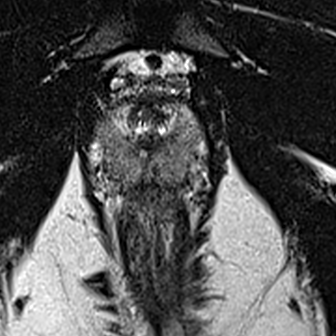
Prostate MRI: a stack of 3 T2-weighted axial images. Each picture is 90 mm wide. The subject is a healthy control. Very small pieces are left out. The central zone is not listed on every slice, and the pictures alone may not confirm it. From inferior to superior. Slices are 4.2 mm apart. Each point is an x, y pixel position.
Picture 1. Transition zone: (151, 134).
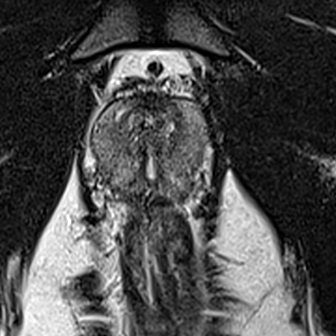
Picture 2. Transition zone: (148, 132).
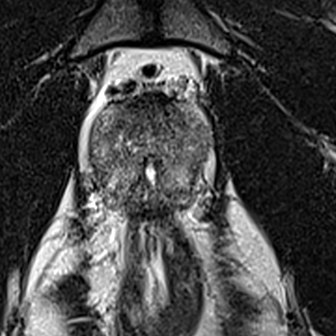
Picture 3. The transition zone is at (152, 128).
Largest cross-section on picture 3: 31 x 33 mm (transverse x anteroposterior). The transition zone accounts for about 30% of the outlined gland volume.